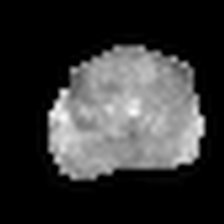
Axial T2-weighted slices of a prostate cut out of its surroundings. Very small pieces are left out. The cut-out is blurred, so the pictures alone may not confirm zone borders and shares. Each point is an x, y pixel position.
Picture 1. Position of the central gland: (127, 89).
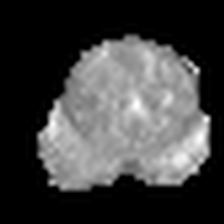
Picture 2. Position of the central gland: (130, 90).
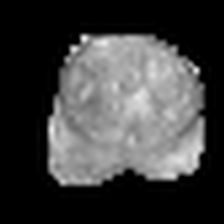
Picture 3. Position of the central gland: (128, 90).
{"central gland": "about 60% of the outlined gland"}